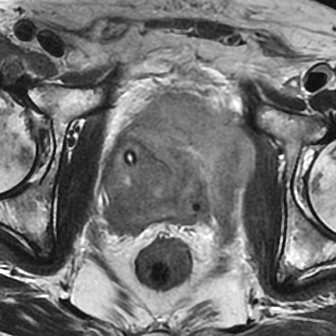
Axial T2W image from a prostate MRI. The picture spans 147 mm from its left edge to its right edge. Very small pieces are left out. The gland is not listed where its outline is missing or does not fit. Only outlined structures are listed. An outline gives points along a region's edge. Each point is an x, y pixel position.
Findings: Position of the prostate gland: outline 163,87 189,88 211,97 247,120 263,139 263,164 241,207 238,237 228,250 211,251 205,233 186,229 118,247 99,229 95,189 102,163 134,105. Position of the periprostatic fat: outline 170,57 186,69 207,65 225,72 242,92 245,113 192,89 164,87 134,106 101,156 109,104 122,72 141,59. It lies anterior to the gland. The lesion lies in the left side of the gland, crossing the midline: outline 168,92 194,94 219,106 234,115 255,142 255,167 235,207 235,236 224,248 212,246 213,233 200,224 160,227 129,244 118,243 105,229 106,206 167,197 192,173 189,156 176,140 134,120 141,105. Size on this slice: 76 x 59 mm. It occupies about 60% of the gland on this slice. On this slice the prostate is 74 mm wide and 72 mm front to back.